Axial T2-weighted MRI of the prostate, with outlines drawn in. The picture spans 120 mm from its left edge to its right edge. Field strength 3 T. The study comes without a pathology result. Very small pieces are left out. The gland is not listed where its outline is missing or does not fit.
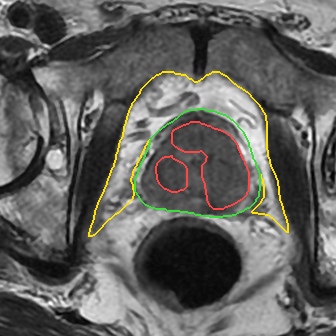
Yellow: the periprostatic adipose tissue. Green: the prostate gland. Outlined in red: a lesion in the left side of the gland, crossing the midline, in 2 parts on this slice.
Level: mid-gland. On this slice the prostate is 44 mm wide and 38 mm front to back.